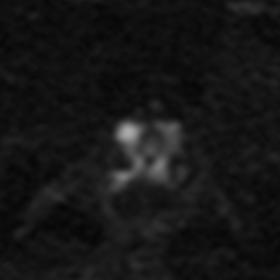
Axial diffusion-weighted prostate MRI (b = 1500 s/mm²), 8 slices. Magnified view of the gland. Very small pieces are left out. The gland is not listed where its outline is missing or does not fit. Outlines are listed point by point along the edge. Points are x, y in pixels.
Picture 1. Prostate: outline 141,102 175,103 193,128 185,167 170,183 131,182 99,139 111,114. The lesion (right side of the gland): outline 125,117 140,117 151,128 147,147 136,158 126,158 114,143 114,125.
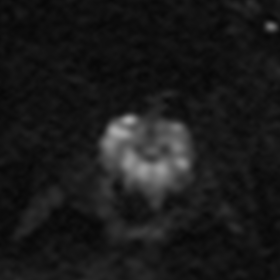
Picture 2. Prostate: outline 125,107 184,114 202,132 206,143 202,178 187,199 167,209 135,209 97,171 93,162 97,128. The lesion lies in the gland on both sides of the midline: outline 173,137 192,142 192,170 182,181 160,192 139,192 124,184 117,153 125,141 140,141 145,153 155,158.
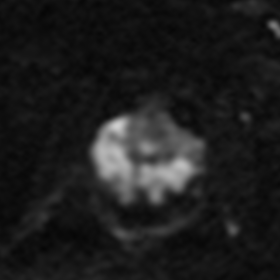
Picture 3. Position of the prostate: outline 139,93 171,97 179,115 206,139 213,175 198,202 161,213 105,216 94,212 86,195 80,157 83,136 107,104. The lesion lies in the right side of the gland, crossing the midline: outline 111,113 130,118 128,143 143,161 201,158 198,182 173,199 150,205 135,199 108,206 93,172 90,149 97,128.
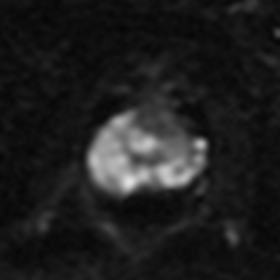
Picture 4. Prostate: outline 119,100 126,100 145,124 212,131 217,153 192,188 174,197 140,193 129,199 109,199 87,188 82,170 87,128 100,111. The lesion lies in the right posterior gland, crossing the midline: outline 100,130 116,130 136,160 192,157 193,177 181,186 140,183 104,189 96,184.
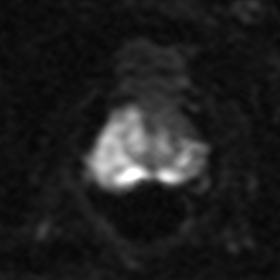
Picture 5. The prostate is at outline 125,99 151,103 156,122 174,143 213,141 210,181 195,196 104,203 90,189 85,174 89,128 105,110. The lesion (posterior gland on both sides of the midline): outline 132,158 178,162 188,169 189,183 182,189 153,186 115,192 107,184 107,166.
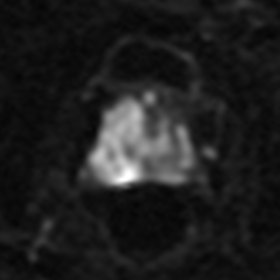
Picture 6. Prostate: outline 111,90 143,90 157,113 178,114 198,127 209,162 202,188 184,196 172,192 119,196 95,192 77,178 76,157 87,118. The lesion lies in the right side of the gland: outline 122,100 133,100 144,114 151,164 143,185 117,189 94,178 90,149 107,108.
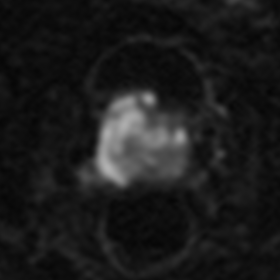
Picture 7. The prostate is at outline 118,79 140,80 167,103 194,107 202,114 202,152 209,174 205,185 191,192 143,189 121,206 107,204 83,167 83,122 100,91. The lesion lies in the right side of the gland: outline 122,90 140,93 148,118 136,134 125,132 114,143 114,152 132,182 122,192 112,192 93,166 93,133 104,104.
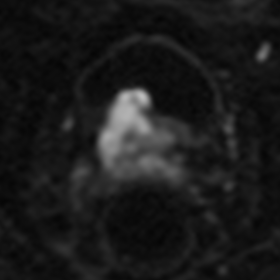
Picture 8. Position of the prostate: outline 140,78 161,97 163,106 196,124 187,193 117,189 90,167 90,125 107,94 118,83. The lesion is in the right side of the gland, at outline 132,90 147,90 151,94 151,112 131,133 127,157 120,164 103,165 97,160 100,129 113,115 117,95.
The lesion: right side of the gland, crossing the midline, outlined on pictures 1 to 8, largest on picture 3; markedly hyperintense to the adjacent tissue on picture 3.